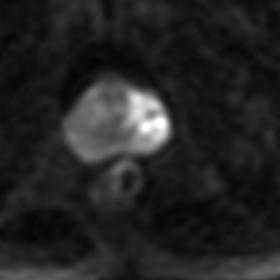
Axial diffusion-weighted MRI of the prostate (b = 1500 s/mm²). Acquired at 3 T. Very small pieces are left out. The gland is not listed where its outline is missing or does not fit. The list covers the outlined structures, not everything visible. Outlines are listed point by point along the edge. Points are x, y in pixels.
Position of the prostate gland: outline 115,56 142,61 190,101 190,145 172,163 126,155 82,167 64,157 68,90 98,60. The lesion lies in the left side of the gland: outline 124,80 142,80 170,98 179,131 169,147 143,148 124,134 114,110. It occupies about 30% of the gland on this slice. Relative to the tissue around it, it is markedly hyperintense.